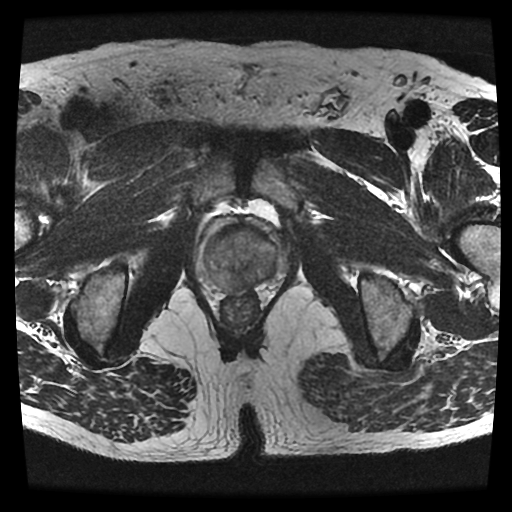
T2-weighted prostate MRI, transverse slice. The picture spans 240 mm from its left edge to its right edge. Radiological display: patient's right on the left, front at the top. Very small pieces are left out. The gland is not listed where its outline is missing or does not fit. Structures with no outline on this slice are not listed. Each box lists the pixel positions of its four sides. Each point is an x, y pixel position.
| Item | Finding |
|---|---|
| Level | mid-gland |
| Prostate | box left=196, top=216, right=290, bottom=297 |
| Periprostatic adipose tissue | (266, 210); anterior to the gland |
| Lesion | left side of the gland, crossing the midline; box left=230, top=237, right=278, bottom=288; 29 x 16 mm; mildly hypointense to the adjacent tissue |
| Gland size | 44 x 38 mm (transverse x anteroposterior) |